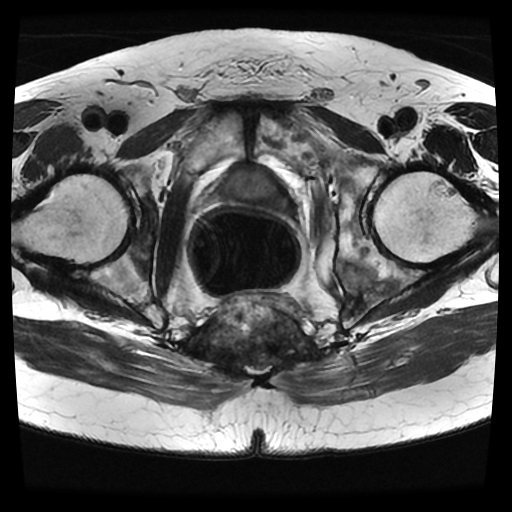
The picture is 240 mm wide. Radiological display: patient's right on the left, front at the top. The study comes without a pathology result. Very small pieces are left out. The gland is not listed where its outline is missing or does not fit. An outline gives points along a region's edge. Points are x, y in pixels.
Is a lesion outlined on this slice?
Yes, one.
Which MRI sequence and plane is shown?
T2-weighted prostate MRI, transverse slice.
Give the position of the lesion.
Outline (267, 176) (273, 177) (284, 188) (293, 204) (295, 219) (281, 215) (267, 203) (255, 202) (258, 196) (266, 192) (270, 186).
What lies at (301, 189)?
The periprostatic fat.
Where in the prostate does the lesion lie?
In the left side of the gland.
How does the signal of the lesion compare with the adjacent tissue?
Hypointense.
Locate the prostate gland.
Outline (238, 162) (271, 168) (290, 190) (299, 222) (290, 222) (268, 207) (237, 202) (204, 204) (212, 187).